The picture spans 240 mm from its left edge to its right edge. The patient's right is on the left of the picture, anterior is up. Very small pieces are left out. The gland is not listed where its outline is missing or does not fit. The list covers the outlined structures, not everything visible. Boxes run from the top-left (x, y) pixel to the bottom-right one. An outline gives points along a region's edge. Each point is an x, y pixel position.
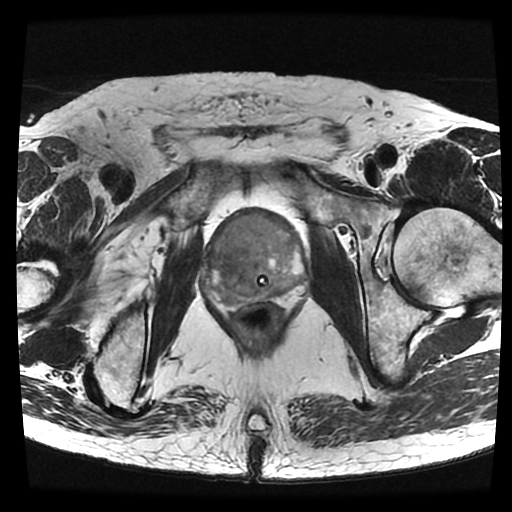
Findings: Axial T2W image from a prostate MRI. The prostate is at box (210, 208) to (304, 303). Position of the periprostatic fat: outline 259,183 279,184 308,211 314,225 311,272 305,253 291,226 279,215 262,208 252,208 228,219 207,238 206,246 197,249 199,219 204,211 223,193. It lies anterior to and on both sides of the gland. In the midline the fat in front of the gland is 11 mm thick. Its area is about 0.5 times that of the gland on this slice. Lesion 1 is in the left anterior gland, at box (247, 213) to (290, 260). It measures 28 x 13 mm. Lesion 2 is in the right posterior gland, at box (221, 272) to (262, 298). It measures 21 x 10 mm.